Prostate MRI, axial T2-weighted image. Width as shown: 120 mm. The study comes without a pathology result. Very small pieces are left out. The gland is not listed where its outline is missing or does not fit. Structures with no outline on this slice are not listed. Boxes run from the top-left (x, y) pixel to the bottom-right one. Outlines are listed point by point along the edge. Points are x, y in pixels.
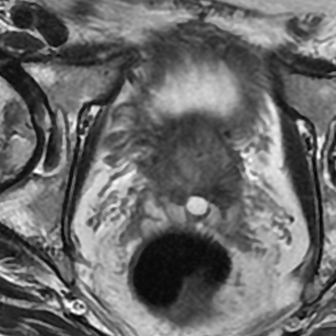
{"level": "base", "prostate": "box (152, 117) to (252, 216)", "lesion": "left side of the gland, crossing the midline; outline 201,119 221,135 226,163 239,161 243,168 238,199 229,209 218,206 196,188 204,162 200,151 184,139 184,131; 33 x 18 mm; about 35% of the gland's cross-section; mildly hypointense to the adjacent tissue"}